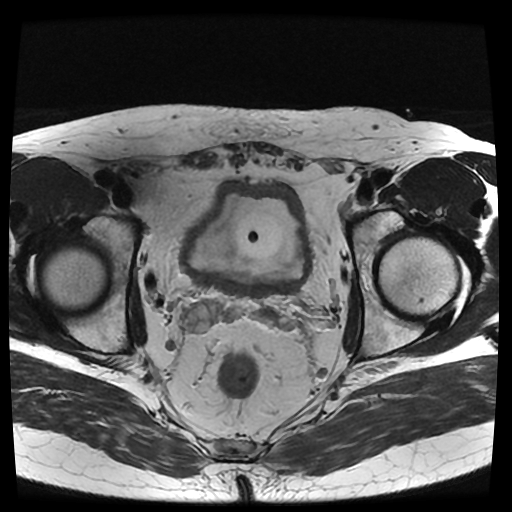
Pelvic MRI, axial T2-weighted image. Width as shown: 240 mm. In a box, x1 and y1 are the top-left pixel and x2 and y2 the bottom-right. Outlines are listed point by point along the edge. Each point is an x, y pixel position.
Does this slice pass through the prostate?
No. The slice is superior to the prostate base.